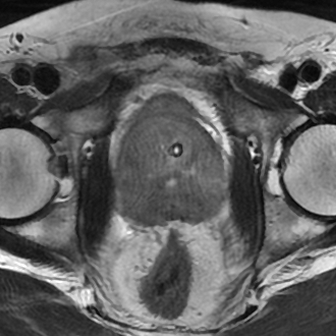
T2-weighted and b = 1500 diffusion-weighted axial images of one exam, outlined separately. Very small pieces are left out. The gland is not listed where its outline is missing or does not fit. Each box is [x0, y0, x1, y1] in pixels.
T2: lesion at box [117, 128, 205, 223].
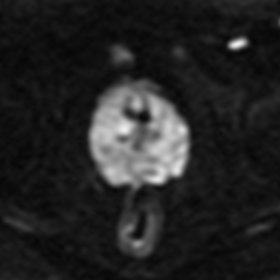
DWI: lesion at box [94, 106, 196, 191].
The lesion outlined on T2 is in the right posterior gland, crossing the midline. The lesion outlined on DWI is in the prostate region, across the midline.